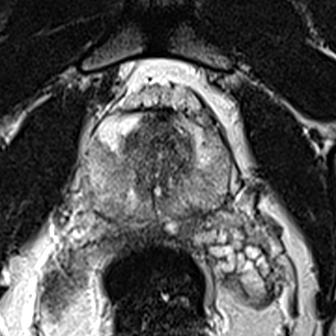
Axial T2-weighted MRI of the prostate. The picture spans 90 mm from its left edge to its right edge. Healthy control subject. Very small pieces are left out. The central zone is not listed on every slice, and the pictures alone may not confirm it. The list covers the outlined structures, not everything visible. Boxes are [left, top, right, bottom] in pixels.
- Peripheral zone (PZ): right part box [88, 112, 148, 216]; left part box [174, 114, 230, 213].
- Position of the transition zone (TZ): box [129, 125, 194, 185].
- Position of the central zone (CZ): box [133, 196, 183, 220].
- Position of the anterior fibromuscular stroma (AFMS): box [144, 108, 172, 123].
- About 25% of the gland's area here is transition zone.
- The peripheral zone is hyperintense to the transition zone.